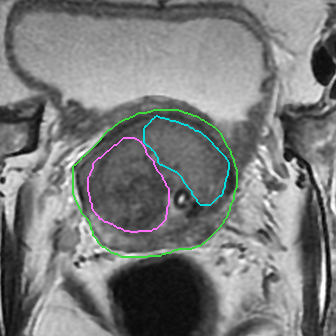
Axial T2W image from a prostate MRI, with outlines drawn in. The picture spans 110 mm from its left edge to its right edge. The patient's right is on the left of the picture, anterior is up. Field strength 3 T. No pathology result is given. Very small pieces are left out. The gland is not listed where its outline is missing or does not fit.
{"magenta": "central gland", "green": "prostate", "cyan": "a lesion in the left anterior gland"}